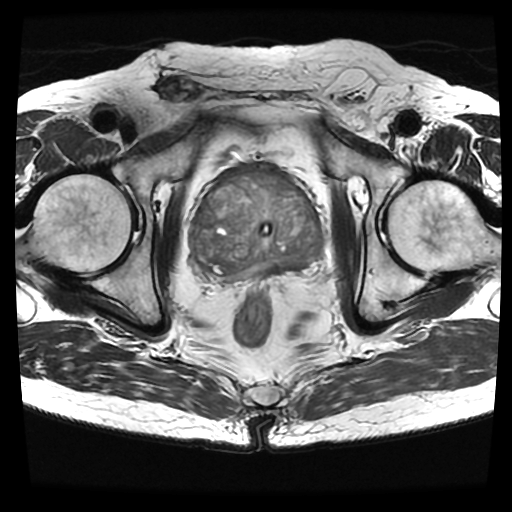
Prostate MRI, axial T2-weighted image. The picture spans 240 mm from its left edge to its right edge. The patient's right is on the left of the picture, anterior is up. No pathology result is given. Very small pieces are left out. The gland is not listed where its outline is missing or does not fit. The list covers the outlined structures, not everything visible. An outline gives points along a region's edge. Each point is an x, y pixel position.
- Level: mid-gland.
- The prostate gland is at outline 237,163 274,164 305,188 327,239 321,264 250,286 214,285 193,272 189,243 199,204 213,182.
- The central gland is at outline 243,171 275,174 300,194 310,209 311,239 287,258 231,274 208,273 196,249 206,202 216,187.
- Position of the periprostatic adipose tissue: outline 286,128 294,128 307,134 320,156 326,190 326,217 333,241 342,301 335,303 324,299 316,288 315,281 325,253 326,240 304,189 273,165 238,164 226,170 207,191 194,223 187,267 192,278 202,288 202,301 191,308 178,304 170,292 168,277 175,258 188,199 207,141 213,135 232,129 243,129 256,137 261,137. It lies anterior to and on both sides of the gland. Anterior midline fat thickness: 13 mm. Its area is about 0.7 times that of the gland on this slice.
- The lesion (left anterior central gland): outline 251,175 266,175 271,177 286,187 290,192 290,197 280,197 269,190 260,188 252,181. Size on this slice: 21 x 7 mm. Relative to the tissue around it, it is mildly hypointense.
- On this slice the prostate is 64 mm wide and 57 mm front to back.